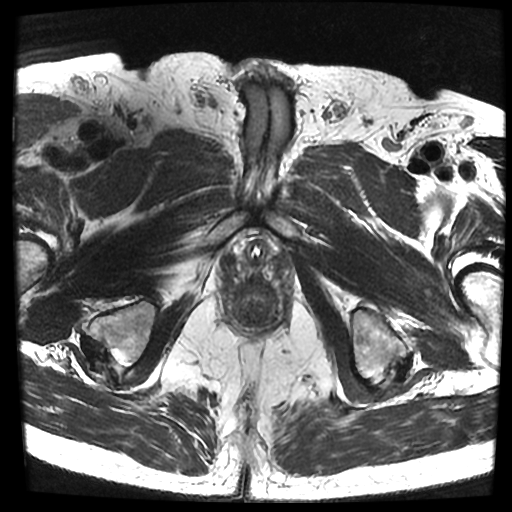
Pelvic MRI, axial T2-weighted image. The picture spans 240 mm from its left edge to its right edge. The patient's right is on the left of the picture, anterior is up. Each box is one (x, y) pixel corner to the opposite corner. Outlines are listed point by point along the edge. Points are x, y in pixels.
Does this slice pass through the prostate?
The prostate is not on this slice. The slice lies below the apex of the gland.